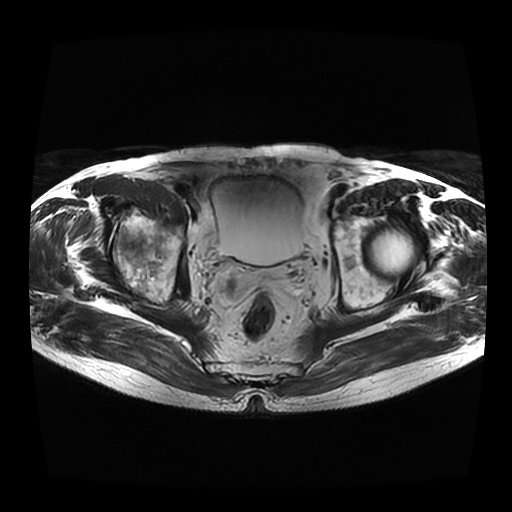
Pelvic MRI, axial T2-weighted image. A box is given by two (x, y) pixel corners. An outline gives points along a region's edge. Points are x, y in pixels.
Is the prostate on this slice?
No. The slice lies above the base of the gland.